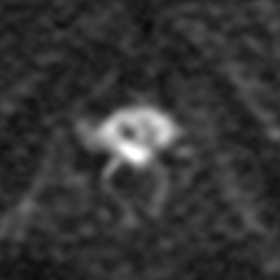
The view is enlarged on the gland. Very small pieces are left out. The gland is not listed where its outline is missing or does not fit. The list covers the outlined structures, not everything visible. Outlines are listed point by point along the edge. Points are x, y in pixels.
Findings: DWI of the prostate at b = 1500 s/mm², axial slice. Prostate: outline 131,88 180,98 204,127 203,149 144,177 113,177 89,166 79,153 80,112 105,92. This slice has no outlined lesion.